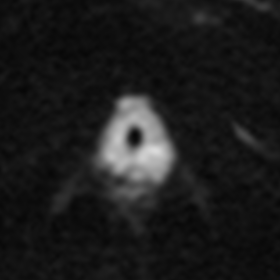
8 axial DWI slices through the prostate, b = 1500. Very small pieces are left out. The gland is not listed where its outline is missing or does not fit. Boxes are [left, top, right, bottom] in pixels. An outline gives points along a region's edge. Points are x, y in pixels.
Picture 1. Position of the prostate: box [95, 89, 174, 193]. The lesion (left posterior gland, crossing the midline): box [113, 139, 163, 179].
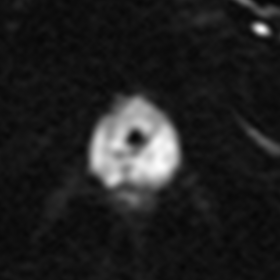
Picture 2. Position of the prostate: box [92, 93, 185, 190]. The lesion lies in the left side of the gland: box [135, 121, 178, 179].
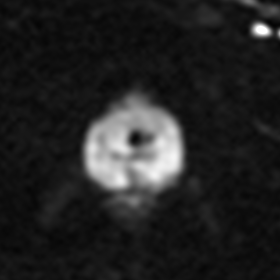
Picture 3. Position of the prostate: box [84, 93, 185, 204]. The lesion (left side of the gland): box [131, 118, 174, 186].
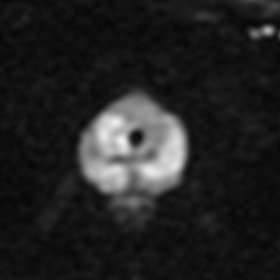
Picture 4. Prostate: box [74, 86, 196, 208]. The lesion is in the gland on both sides of the midline, in 2 parts on this slice, at box [88, 108, 132, 193]; box [134, 114, 181, 182].
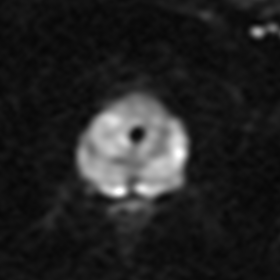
Picture 5. The prostate is at box [77, 86, 192, 211]. The lesion lies in the left side of the gland, in 2 parts on this slice, not all on that side: box [106, 179, 131, 200]; outline 169,118 177,122 185,134 181,160 174,174 162,186 149,190 135,181 135,169 152,152 157,136.
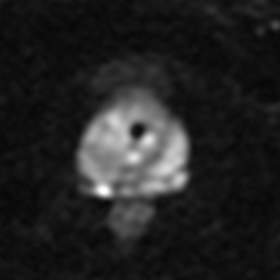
Picture 6. Prostate: box [74, 86, 192, 200]. The lesion (left posterior gland): box [142, 132, 181, 179].
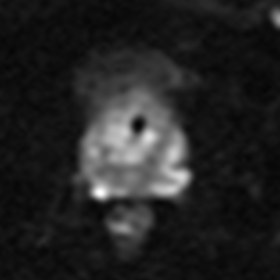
Picture 7. Prostate: box [74, 82, 196, 208]. The lesion lies in the left posterior gland: box [146, 136, 185, 197].
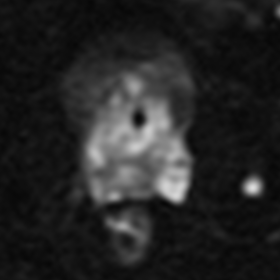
Picture 8. Prostate: box [74, 71, 199, 211]. The lesion lies in the left posterior gland: box [149, 136, 189, 200].
- The lesion is in the left side of the gland, crossing the midline, on pictures 1 to 8, largest on picture 4; markedly hyperintense to the adjacent tissue on picture 4.